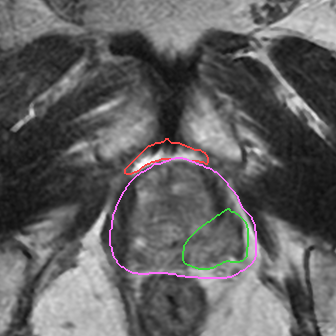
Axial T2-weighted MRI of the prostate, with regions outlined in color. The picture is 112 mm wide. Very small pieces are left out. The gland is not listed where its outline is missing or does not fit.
Red: the periprostatic adipose tissue. The magenta line outlines the prostate gland. Outlined in green: a lesion in the left posterior gland.
The gland measures 48 mm transverse by 39 mm anteroposterior on this slice.